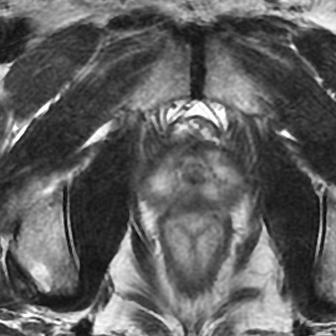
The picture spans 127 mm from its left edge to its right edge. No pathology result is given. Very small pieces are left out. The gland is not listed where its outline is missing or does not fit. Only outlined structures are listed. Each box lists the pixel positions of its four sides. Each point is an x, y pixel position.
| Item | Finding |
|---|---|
| Study | Prostate MRI, axial T2-weighted image |
| Level | apex |
| Prostate gland | box left=146, top=144, right=246, bottom=215 |
| Periprostatic adipose tissue | (198, 118); anterior to the gland; 15 mm thick in the anterior midline |
| Lesion | posterior gland on both sides of the midline; box left=159, top=182, right=243, bottom=212; 32 x 9 mm; about 25% of the gland's cross-section; hypointense to the adjacent tissue |